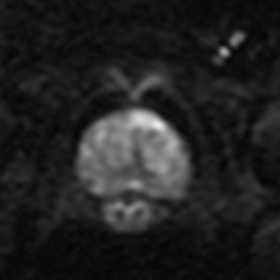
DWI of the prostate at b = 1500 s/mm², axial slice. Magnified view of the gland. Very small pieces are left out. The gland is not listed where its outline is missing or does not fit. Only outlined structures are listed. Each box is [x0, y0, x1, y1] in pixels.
Findings: Position of the prostate: box [76, 104, 194, 206]. The lesion lies in the right anterior gland: box [89, 126, 117, 149].